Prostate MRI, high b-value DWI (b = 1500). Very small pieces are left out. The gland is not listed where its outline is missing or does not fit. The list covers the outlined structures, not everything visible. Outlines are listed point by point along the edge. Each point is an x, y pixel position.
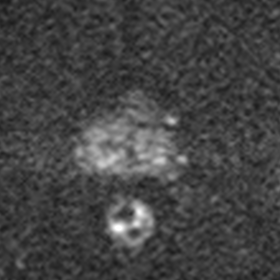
Findings: Prostate gland: outline 123,93 152,96 170,109 186,130 194,149 194,170 178,190 95,185 74,169 72,137 79,125 95,109. No lesion is outlined on this slice.